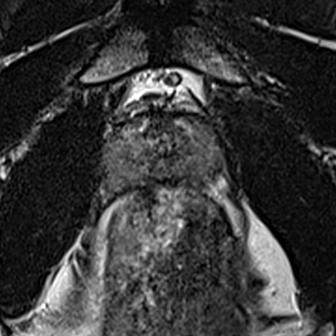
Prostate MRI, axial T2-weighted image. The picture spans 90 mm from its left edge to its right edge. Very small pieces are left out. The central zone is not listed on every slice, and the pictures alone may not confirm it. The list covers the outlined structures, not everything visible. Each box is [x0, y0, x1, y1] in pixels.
The peripheral zone (PZ) lies on both sides: on the right at box [106, 119, 149, 193]; on the left at box [177, 117, 219, 178]. Transition zone: box [149, 130, 184, 176]. Position of the anterior fibromuscular stroma: box [147, 115, 178, 131].